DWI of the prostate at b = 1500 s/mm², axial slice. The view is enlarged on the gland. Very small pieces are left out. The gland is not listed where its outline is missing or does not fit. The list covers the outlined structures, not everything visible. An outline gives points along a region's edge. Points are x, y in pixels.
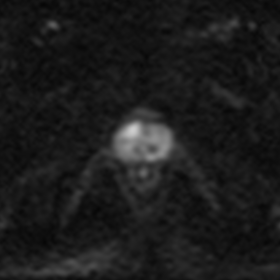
Findings: Prostate gland: outline (133, 110) (158, 113) (175, 132) (170, 157) (156, 166) (125, 166) (111, 158) (111, 137) (119, 119). The lesion is in the right side of the gland, at outline (128, 118) (142, 118) (145, 121) (146, 131) (137, 145) (125, 150) (116, 141) (116, 135). Relative to the tissue around it, it is hyperintense.